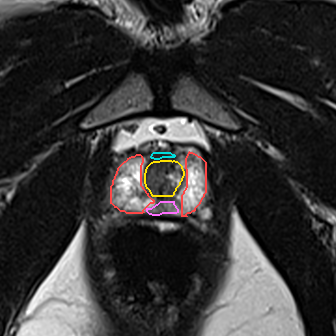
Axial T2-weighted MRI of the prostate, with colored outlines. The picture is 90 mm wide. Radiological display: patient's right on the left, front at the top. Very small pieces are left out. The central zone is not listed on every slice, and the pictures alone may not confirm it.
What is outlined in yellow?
The transition zone (TZ).
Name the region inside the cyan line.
The anterior fibromuscular stroma.
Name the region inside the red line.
The peripheral zone.
The peripheral zone is hyperintense to the transition zone.